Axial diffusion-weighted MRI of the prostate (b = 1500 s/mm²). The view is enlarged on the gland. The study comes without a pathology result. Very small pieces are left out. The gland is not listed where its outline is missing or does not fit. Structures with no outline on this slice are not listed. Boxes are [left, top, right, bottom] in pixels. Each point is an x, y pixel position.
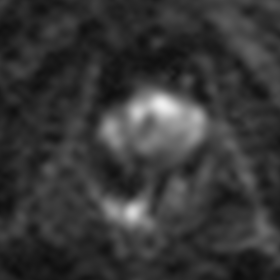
The prostate gland is at box [87, 66, 218, 178]. The lesion lies in the anterior gland on both sides of the midline: (152, 105). It is markedly hyperintense to the adjacent prostate tissue.